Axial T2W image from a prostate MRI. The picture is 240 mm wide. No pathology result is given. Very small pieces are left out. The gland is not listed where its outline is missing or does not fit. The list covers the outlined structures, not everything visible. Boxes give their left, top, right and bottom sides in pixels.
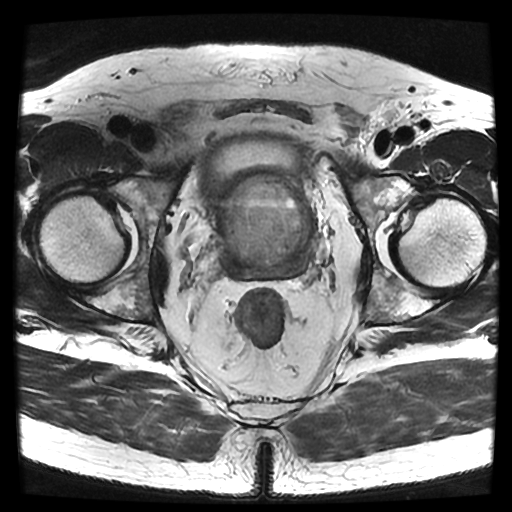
- Prostate gland: box left=215, top=168, right=320, bottom=285.
- No lesion is outlined on this slice.
- The gland measures 49 mm transverse by 55 mm anteroposterior on this slice.